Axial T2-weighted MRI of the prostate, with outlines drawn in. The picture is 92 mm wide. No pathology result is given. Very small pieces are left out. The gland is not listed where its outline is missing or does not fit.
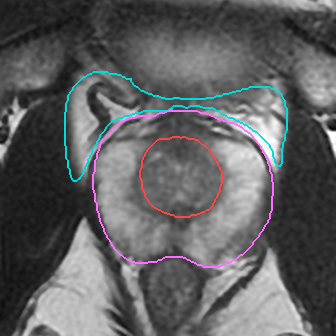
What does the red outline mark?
The central gland.
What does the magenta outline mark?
The prostate.
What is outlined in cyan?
The periprostatic adipose tissue.
The gland measures 49 mm transverse by 42 mm anteroposterior on this slice. About 25% of the gland's area here is central gland.